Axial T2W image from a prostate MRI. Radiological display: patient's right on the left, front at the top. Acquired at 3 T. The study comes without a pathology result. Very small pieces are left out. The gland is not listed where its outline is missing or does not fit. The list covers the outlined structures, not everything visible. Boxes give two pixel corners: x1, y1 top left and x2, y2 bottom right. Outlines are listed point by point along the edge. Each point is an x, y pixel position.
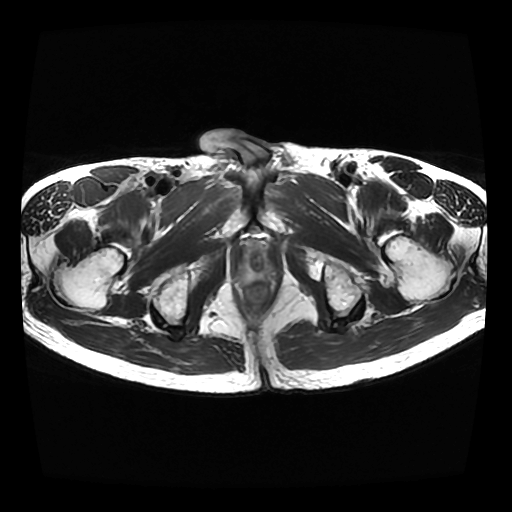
The prostate is at box x1=230 y1=240 x2=284 y2=289. Central gland: box x1=247 y1=249 x2=267 y2=273. Position of the periprostatic adipose tissue: outline 253,227 269,229 275,236 275,240 260,241 238,239 238,234 242,230. It lies anterior to the gland. This slice has no outlined lesion.